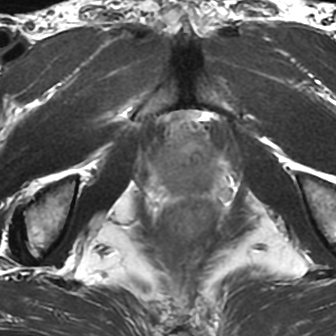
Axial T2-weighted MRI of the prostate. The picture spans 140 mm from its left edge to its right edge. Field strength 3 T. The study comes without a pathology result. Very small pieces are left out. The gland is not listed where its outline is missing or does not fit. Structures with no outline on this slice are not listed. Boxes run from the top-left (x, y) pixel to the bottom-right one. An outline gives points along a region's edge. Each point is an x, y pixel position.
- Position of the prostate gland: box (135, 111) to (237, 206).
- The lesion lies in the right side of the gland: outline 158,130 163,131 181,153 195,176 205,186 203,192 195,193 183,189 173,191 164,185 151,168 147,161 147,148. Size on this slice: 32 x 14 mm.
- On this slice the prostate is 43 mm wide and 40 mm front to back.